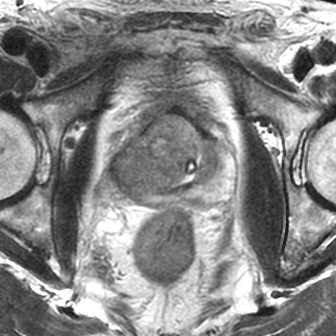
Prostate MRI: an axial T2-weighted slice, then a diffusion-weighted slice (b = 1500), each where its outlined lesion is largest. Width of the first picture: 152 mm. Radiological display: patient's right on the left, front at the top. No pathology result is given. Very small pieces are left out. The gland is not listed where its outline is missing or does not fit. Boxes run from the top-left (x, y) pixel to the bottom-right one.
T2: lesion at box (111, 105) to (218, 202).
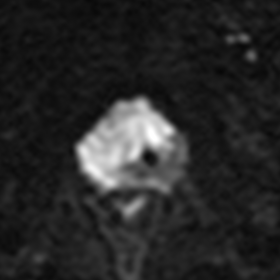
DWI: lesion at box (77, 101) to (173, 187).
The lesion outlined on T2 is in the gland on both sides of the midline and measures 52 x 40 mm. The lesion outlined on DWI is in the right side of the gland, crossing the midline. It is markedly hyperintense on DWI.